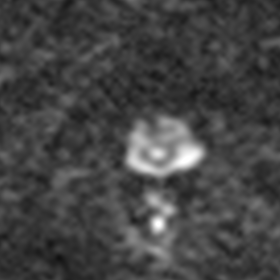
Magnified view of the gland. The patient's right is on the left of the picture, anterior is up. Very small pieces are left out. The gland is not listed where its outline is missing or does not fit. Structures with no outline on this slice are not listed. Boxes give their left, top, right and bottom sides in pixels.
- Axial diffusion-weighted MRI of the prostate (b = 2000 s/mm²).
- Prostate: box left=123, top=107, right=213, bottom=185.
- The lesion is in the left side of the gland, at box left=172, top=136, right=201, bottom=169. It is hyperintense to the adjacent prostate tissue.